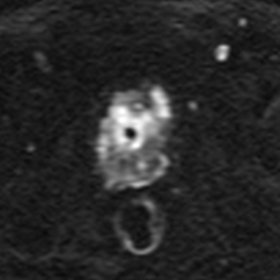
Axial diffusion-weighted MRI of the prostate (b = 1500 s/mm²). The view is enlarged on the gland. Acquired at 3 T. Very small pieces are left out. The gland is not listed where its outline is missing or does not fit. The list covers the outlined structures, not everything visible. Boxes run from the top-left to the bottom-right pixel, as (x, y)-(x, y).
Position of the prostate: box (88, 70)-(184, 197). The lesion is in the gland on both sides of the midline, at box (105, 87)-(170, 150). It takes up about 25% of the gland's cross-section. It is markedly hyperintense to the adjacent prostate tissue.